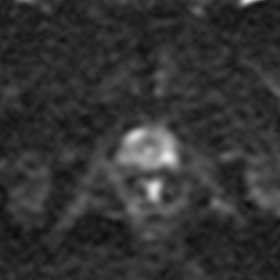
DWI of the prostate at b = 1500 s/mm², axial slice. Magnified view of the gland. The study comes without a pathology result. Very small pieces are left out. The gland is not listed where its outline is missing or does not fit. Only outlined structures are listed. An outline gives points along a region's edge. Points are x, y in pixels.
Prostate: outline 165,114 172,115 183,130 187,149 186,178 134,182 128,176 101,170 101,159 115,144 115,130 120,125 134,118 158,118. This slice has no outlined lesion.